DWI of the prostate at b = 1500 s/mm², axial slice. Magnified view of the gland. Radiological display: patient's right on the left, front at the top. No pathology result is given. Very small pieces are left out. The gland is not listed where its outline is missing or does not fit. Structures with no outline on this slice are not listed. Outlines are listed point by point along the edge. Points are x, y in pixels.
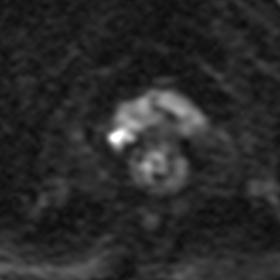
Position of the prostate: outline 115,76 196,84 217,109 216,138 196,158 143,165 120,177 102,172 84,151 84,129 94,98. The lesion is in the right side of the gland, crossing the midline, at outline 121,90 132,90 138,95 136,109 153,123 176,122 183,138 182,148 176,152 144,152 123,159 105,158 97,148 97,131 108,101. It occupies about 35% of the gland on this slice.